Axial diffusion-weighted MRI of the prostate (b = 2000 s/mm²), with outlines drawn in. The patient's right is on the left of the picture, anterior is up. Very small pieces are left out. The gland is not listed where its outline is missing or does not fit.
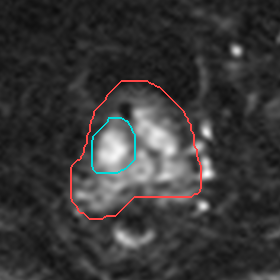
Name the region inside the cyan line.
A lesion in the right side of the gland.
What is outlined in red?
The prostate gland.
The lesion is hyperintense to the adjacent prostate tissue.